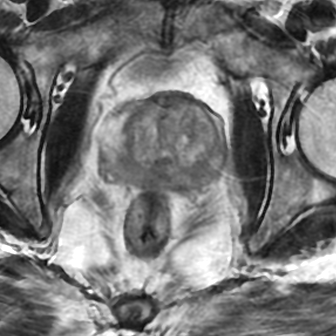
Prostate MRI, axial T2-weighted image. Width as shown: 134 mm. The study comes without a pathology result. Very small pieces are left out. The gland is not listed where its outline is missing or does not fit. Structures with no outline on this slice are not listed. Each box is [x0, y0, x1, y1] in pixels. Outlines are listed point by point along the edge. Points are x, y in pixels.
This slice is at the mid-gland. Position of the prostate: box [89, 86, 233, 192]. Position of the central gland: box [123, 94, 217, 175]. Periprostatic fat: outline 147,39 155,39 157,49 165,54 189,42 206,42 214,48 224,60 232,85 233,122 202,88 170,81 130,91 101,106 80,143 90,101 102,77 121,53. It is outlined anterior to the prostate. In the midline the fat in front of the gland is 12 mm thick. Its area is about 0.5 times that of the gland on this slice. The lesion (right posterior peripheral zone): box [107, 155, 148, 185]. Size on this slice: 17 x 10 mm. On this slice the prostate is 58 mm wide and 43 mm front to back.